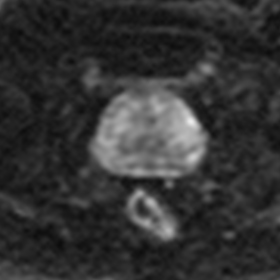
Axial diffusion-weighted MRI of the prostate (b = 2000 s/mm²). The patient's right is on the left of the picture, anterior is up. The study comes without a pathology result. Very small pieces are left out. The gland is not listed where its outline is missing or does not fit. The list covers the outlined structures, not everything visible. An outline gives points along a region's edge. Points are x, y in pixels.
Prostate: outline (144, 78) (167, 79) (199, 109) (209, 130) (209, 156) (194, 177) (122, 180) (92, 159) (89, 127) (99, 103) (110, 92). The lesion is in the gland on both sides of the midline, in 2 parts on this slice, at outline (131, 92) (138, 92) (146, 103) (149, 153) (139, 169) (120, 173) (99, 152) (99, 125) (106, 108) (119, 95); outline (153, 89) (173, 92) (202, 124) (202, 153) (186, 166) (172, 163) (162, 150) (152, 116). It occupies about 60% of the gland on this slice.